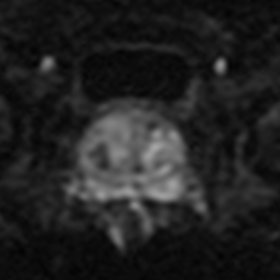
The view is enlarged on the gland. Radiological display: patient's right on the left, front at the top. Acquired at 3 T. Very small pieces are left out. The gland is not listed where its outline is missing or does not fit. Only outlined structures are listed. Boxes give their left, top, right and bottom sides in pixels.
- Axial diffusion-weighted MRI of the prostate (b = 1500 s/mm²).
- The prostate is at box left=70, top=98, right=206, bottom=203.
- The lesion (left side of the gland): box left=140, top=130, right=175, bottom=165. It is hyperintense to the adjacent prostate tissue.